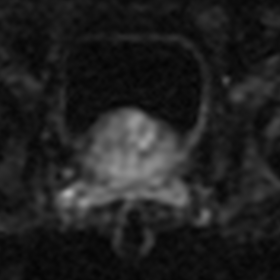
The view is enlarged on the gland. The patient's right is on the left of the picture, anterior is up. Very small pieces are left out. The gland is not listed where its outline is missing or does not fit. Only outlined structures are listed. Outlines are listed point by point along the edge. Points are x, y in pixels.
Axial diffusion-weighted MRI of the prostate (b = 1500 s/mm²). Prostate gland: outline 108,107 140,107 167,117 184,134 184,173 157,190 142,193 121,193 77,177 70,170 70,140 79,127. This slice has no outlined lesion.